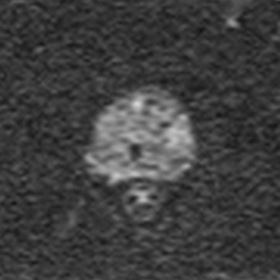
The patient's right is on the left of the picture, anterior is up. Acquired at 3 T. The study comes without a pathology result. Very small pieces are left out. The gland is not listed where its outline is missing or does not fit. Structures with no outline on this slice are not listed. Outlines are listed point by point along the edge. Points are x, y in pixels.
Axial diffusion-weighted MRI of the prostate (b = 1500 s/mm²). Prostate: outline 145,81 177,81 199,112 203,169 190,186 130,186 106,196 82,176 79,144 88,137 88,122 107,93. No lesion is outlined on this slice.